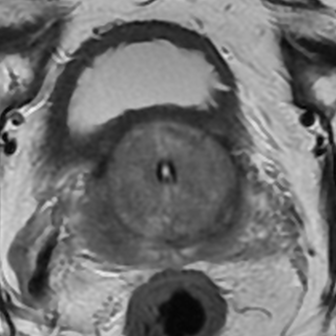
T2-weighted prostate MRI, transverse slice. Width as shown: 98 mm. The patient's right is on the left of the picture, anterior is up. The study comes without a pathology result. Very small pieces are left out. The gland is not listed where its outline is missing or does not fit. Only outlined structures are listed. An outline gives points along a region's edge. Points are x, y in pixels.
Findings: Prostate gland: outline (156, 113) (208, 126) (229, 142) (250, 179) (249, 215) (233, 254) (194, 267) (146, 267) (90, 246) (81, 209) (105, 152) (124, 122). The central gland is at outline (152, 117) (218, 137) (238, 169) (242, 192) (229, 220) (191, 247) (147, 238) (110, 217) (104, 161) (129, 124). No lesion is outlined on this slice. The gland measures 50 mm transverse by 45 mm anteroposterior on this slice.